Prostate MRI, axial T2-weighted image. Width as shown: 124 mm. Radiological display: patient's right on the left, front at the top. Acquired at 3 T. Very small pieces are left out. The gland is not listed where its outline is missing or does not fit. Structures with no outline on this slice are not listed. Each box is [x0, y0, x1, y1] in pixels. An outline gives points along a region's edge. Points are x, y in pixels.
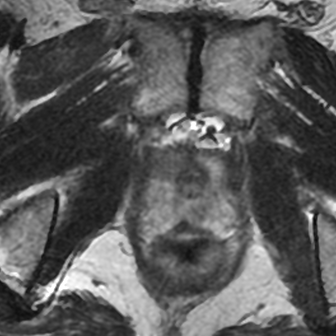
- The slice passes through the prostate at the apex.
- The prostate is at box [127, 145, 246, 260].
- The periprostatic adipose tissue is at outline 183,109 204,109 222,117 235,132 234,148 219,151 185,141 146,143 146,136 167,114. It is outlined anterior to the prostate. In the midline the fat in front of the gland is 12 mm thick. Fat-to-gland area ratio on this slice: about 0.3.
- The lesion is in the right anterior gland, at box [145, 149, 194, 185]. Size on this slice: 20 x 13 mm. Relative to the tissue around it, it is mildly hypointense.
- On this slice the prostate is 44 mm wide and 42 mm front to back.